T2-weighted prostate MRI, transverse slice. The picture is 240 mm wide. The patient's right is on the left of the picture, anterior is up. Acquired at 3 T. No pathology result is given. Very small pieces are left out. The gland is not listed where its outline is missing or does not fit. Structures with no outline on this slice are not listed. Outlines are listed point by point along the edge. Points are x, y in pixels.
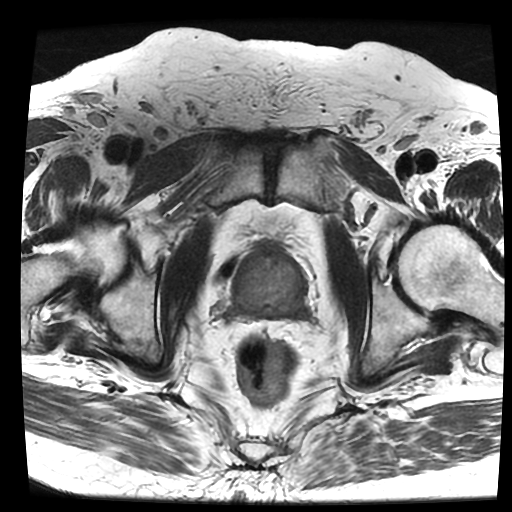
Position of the prostate: outline 262,248 285,252 304,273 303,300 290,314 254,315 234,300 233,284 246,256. Position of the periprostatic adipose tissue: outline 248,197 266,208 297,202 320,219 331,242 336,287 348,325 347,352 309,324 300,268 284,253 267,249 253,251 245,259 232,290 218,353 203,353 189,344 186,321 219,221. It is outlined anterior to and on both sides of the prostate. Fat-to-gland area ratio on this slice: about 3.1. This slice has no outlined lesion. The gland measures 33 mm transverse by 30 mm anteroposterior on this slice.